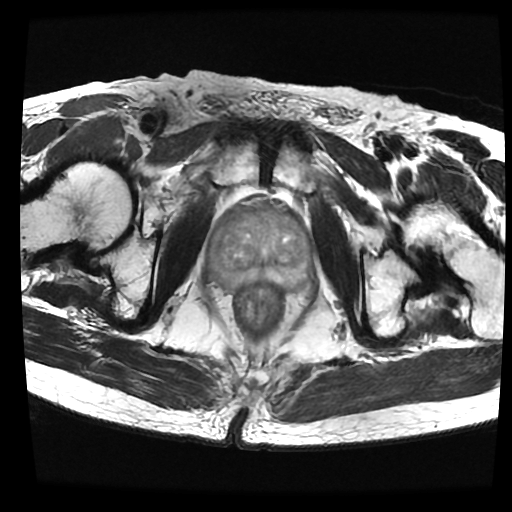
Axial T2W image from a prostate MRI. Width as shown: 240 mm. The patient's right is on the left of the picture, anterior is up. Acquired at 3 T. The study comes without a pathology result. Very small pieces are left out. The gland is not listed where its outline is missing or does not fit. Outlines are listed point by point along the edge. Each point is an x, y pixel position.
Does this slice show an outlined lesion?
No.
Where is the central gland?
Outline (256, 209) (278, 210) (296, 226) (304, 241) (300, 262) (287, 271) (259, 267) (227, 274) (214, 262) (219, 230) (234, 211).
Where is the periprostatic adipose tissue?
Outline (241, 181) (251, 181) (252, 184) (258, 186) (266, 186) (270, 183) (283, 183) (294, 188) (304, 199) (309, 209) (309, 223) (305, 222) (300, 212) (291, 204) (264, 192) (251, 192) (244, 194) (225, 205) (217, 215) (211, 218) (213, 203) (218, 191) (227, 185).
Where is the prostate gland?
Outline (259, 191) (305, 223) (312, 282) (291, 296) (280, 297) (257, 286) (223, 296) (204, 278) (206, 235) (227, 204).